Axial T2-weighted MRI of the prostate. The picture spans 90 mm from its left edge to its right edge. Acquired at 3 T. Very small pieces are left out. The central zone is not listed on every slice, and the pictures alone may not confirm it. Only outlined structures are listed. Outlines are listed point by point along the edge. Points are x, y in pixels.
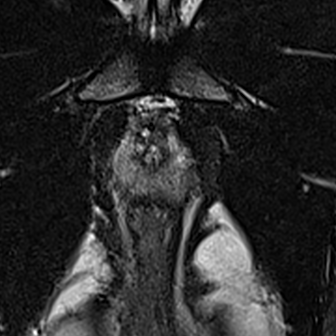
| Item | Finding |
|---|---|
| Peripheral zone | outline 123,136 132,136 134,152 152,169 161,167 168,160 172,153 172,136 181,142 189,155 189,184 179,201 159,192 131,195 120,184 114,167 114,151 |